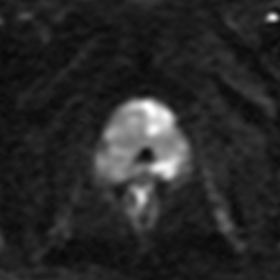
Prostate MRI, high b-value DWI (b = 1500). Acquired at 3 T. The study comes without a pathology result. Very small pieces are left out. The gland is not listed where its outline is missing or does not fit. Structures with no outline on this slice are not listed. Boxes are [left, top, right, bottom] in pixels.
- Position of the prostate gland: box [93, 90, 199, 196].
- The lesion (left side of the gland, crossing the midline, in 2 parts on this slice): box [131, 97, 171, 134]; box [140, 153, 183, 181]. Relative to the tissue around it, it is markedly hyperintense.